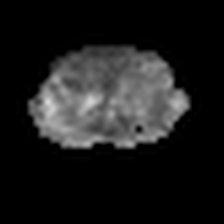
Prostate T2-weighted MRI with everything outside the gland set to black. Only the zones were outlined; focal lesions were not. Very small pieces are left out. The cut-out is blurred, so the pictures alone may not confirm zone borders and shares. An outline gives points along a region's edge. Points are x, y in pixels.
Picture 1. The peripheral zone is at outline 47,80 51,103 68,120 88,132 139,131 148,122 168,112 169,101 175,90 182,89 189,96 190,106 175,123 173,130 156,142 139,143 133,148 118,148 111,143 96,143 89,148 64,148 42,137 29,114 29,101.
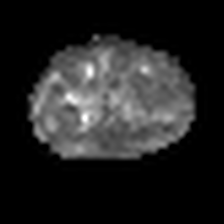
Picture 2. Peripheral zone: outline 193,102 195,119 183,137 155,153 136,159 62,158 52,153 34,131 36,123 41,131 53,137 149,137 171,126.
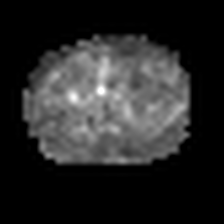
Picture 3. The peripheral zone is at outline 181,133 188,134 177,153 156,159 150,164 58,164 40,152 42,145 56,154 138,153 159,138 176,137.
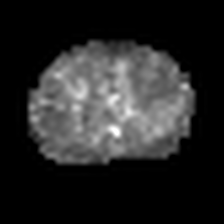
Picture 4. Peripheral zone: outline 187,123 189,135 179,138 178,152 167,158 114,158 106,164 58,164 40,152 39,146 30,134 38,133 75,153 143,154 153,144 165,138 178,137 180,128.
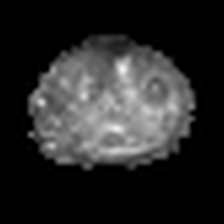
Picture 5. Position of the peripheral zone: outline 182,116 193,119 189,135 180,140 178,152 134,169 119,164 99,164 91,169 76,164 58,164 46,158 30,136 36,123 43,127 48,137 64,143 75,153 144,153 166,137.
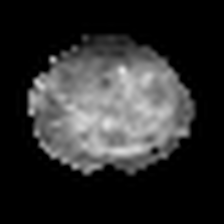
Picture 6. Position of the peripheral zone: outline 187,91 195,102 195,119 190,125 189,135 180,140 178,147 167,158 135,174 127,174 111,164 107,164 92,174 84,174 50,157 34,135 36,118 47,137 69,153 83,159 130,159 138,154 154,153 160,143 166,142 178,130 179,115 184,107.
The central gland accounts for about 85% of the outlined gland volume. The peripheral zone accounts for about 15% of the outlined gland volume.